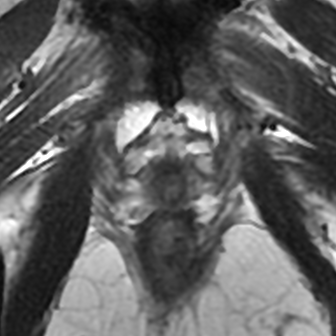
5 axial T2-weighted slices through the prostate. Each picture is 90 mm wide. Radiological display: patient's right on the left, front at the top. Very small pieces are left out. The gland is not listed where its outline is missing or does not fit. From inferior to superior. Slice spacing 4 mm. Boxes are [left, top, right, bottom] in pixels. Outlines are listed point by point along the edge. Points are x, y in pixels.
Picture 1, apex. Periprostatic fat: right part box [112, 87, 165, 151]; left part box [172, 88, 224, 141].
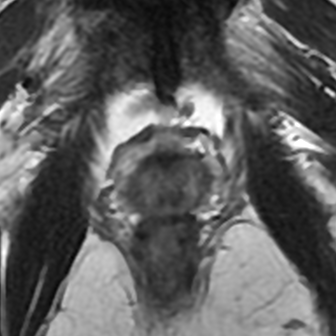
Picture 2, mid-gland. Position of the periprostatic fat: outline 128,80 154,81 163,94 184,80 204,80 234,95 247,123 247,181 235,179 231,143 223,134 204,127 147,127 114,151 88,207 77,179 79,150 99,104.
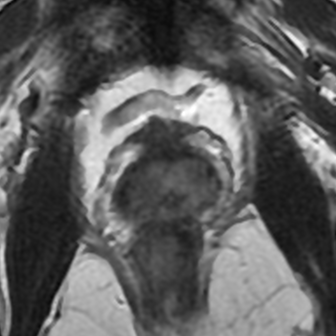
Picture 3, mid-gland. The periprostatic fat is at outline 137,57 206,67 230,78 251,110 258,168 252,183 239,188 237,146 228,132 156,118 109,161 91,223 72,193 72,110 90,83.
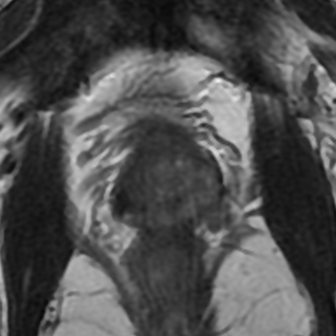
Picture 4, mid-gland. Periprostatic fat: outline 130,45 206,53 237,75 254,113 252,157 261,211 242,214 231,164 212,137 154,111 130,126 109,172 107,204 126,233 114,262 99,248 67,182 63,108 82,76. The lesion is in the left side of the gland, at box [182, 153, 226, 235].
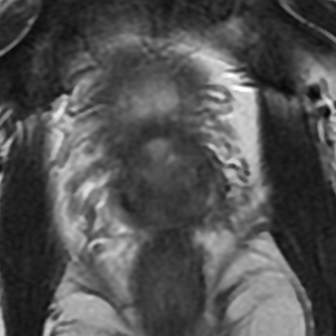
Picture 5. Periprostatic fat: right part box [42, 94, 119, 256]; left part box [203, 71, 265, 232]. The lesion is in the left side of the gland, at box [161, 155, 219, 221].
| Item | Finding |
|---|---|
| Gland | 38 x 33 mm (transverse x anteroposterior) on picture 3 |
| Lesion | left side of the gland; pictures 4 to 5, largest on picture 5 (20 x 15 mm), about 1.7 mL |
| Periprostatic fat | about 17 mL outlined, 1.0 times the gland's volume |